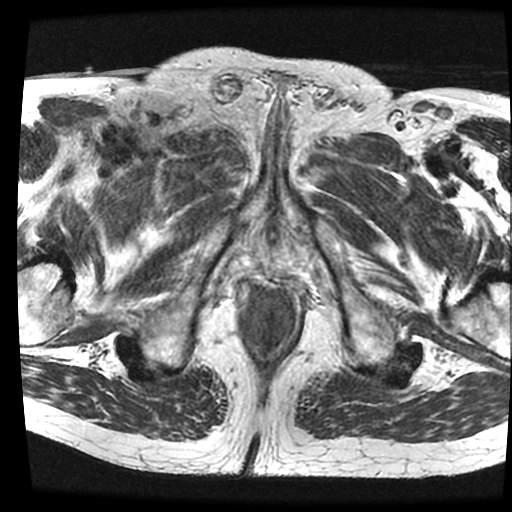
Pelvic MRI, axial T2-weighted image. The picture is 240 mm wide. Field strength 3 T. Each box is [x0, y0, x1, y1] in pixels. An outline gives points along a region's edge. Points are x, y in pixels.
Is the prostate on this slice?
No. The slice is inferior to the prostate apex.